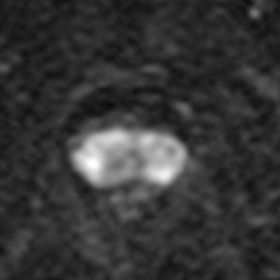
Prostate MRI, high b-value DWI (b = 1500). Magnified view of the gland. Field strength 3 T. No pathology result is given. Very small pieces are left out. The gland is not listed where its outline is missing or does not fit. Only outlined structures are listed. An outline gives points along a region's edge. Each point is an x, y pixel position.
Position of the prostate: outline 95,122 156,122 187,131 191,172 183,187 120,196 88,196 76,188 63,174 63,148 75,131. This slice has no outlined lesion.